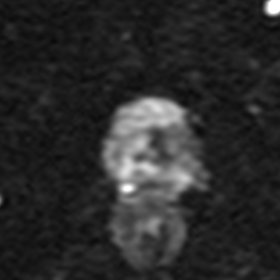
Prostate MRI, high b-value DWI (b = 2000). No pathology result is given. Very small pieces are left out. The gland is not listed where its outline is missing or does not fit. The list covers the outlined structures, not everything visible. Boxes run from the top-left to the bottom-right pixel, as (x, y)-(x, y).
Findings: Prostate gland: box (88, 87)-(224, 209). The lesion is in the right side of the gland, crossing the midline, at box (95, 94)-(199, 198). It occupies about 55% of the gland on this slice.